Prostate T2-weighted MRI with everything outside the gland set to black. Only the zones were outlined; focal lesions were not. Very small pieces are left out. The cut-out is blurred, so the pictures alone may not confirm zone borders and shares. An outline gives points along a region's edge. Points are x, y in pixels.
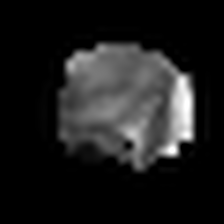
Picture 1. The peripheral zone is at outline (181, 75) (191, 75) (193, 80) (193, 135) (180, 144) (175, 155) (159, 157) (147, 169) (136, 170) (115, 157) (85, 163) (67, 153) (58, 130) (61, 92) (74, 122) (92, 140) (112, 141) (129, 148) (159, 133) (177, 115).
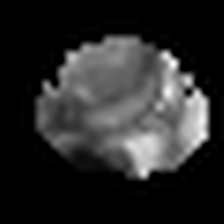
Picture 2. The peripheral zone is at outline (47, 84) (61, 117) (83, 139) (115, 155) (144, 155) (176, 139) (192, 123) (196, 90) (208, 101) (208, 136) (175, 170) (155, 171) (144, 178) (130, 178) (119, 171) (76, 170) (37, 131) (36, 102).
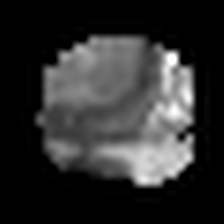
Picture 3. The peripheral zone is at outline (46, 128) (89, 156) (162, 156) (190, 136) (193, 159) (176, 177) (155, 186) (122, 178) (92, 178) (85, 172) (61, 170) (52, 162) (44, 152).
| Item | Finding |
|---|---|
| Central gland | about 75% of the outlined gland |